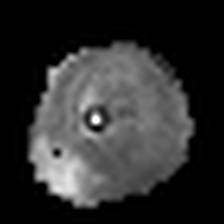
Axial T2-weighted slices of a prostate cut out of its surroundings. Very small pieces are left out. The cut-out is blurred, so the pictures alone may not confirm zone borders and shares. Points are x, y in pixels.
Picture 1. Central gland: (119, 111).
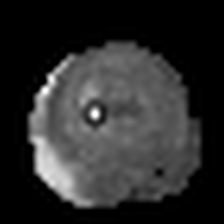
Picture 2. Position of the central gland: (121, 110).
The central gland accounts for about 70% of the outlined gland volume.